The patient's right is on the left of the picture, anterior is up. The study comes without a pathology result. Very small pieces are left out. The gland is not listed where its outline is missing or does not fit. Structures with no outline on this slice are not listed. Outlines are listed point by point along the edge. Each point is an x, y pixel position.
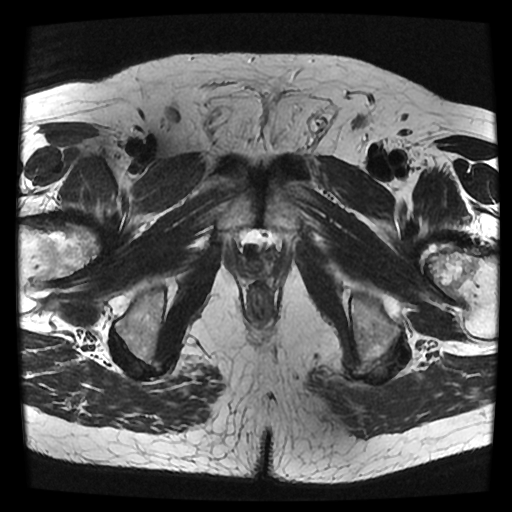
Axial T2W image from a prostate MRI. This slice is at the apex. Position of the prostate gland: outline (241, 241) (258, 242) (263, 247) (268, 243) (278, 244) (283, 250) (283, 270) (279, 277) (273, 281) (240, 278) (236, 268). Position of the periprostatic fat: outline (240, 222) (252, 222) (267, 227) (281, 228) (286, 231) (288, 243) (286, 245) (269, 243) (263, 247) (259, 243) (251, 241) (232, 243) (232, 228). It lies anterior to the gland. The lesion lies in the gland on both sides of the midline, in 2 parts on this slice: outline (245, 244) (256, 246) (260, 250) (259, 258) (253, 263) (246, 263) (244, 261) (242, 248); outline (270, 248) (274, 248) (277, 252) (279, 264) (277, 272) (273, 276) (267, 276) (266, 266) (262, 260) (262, 254). It occupies about 35% of the gland on this slice. Relative to the tissue around it, it is mildly hypointense.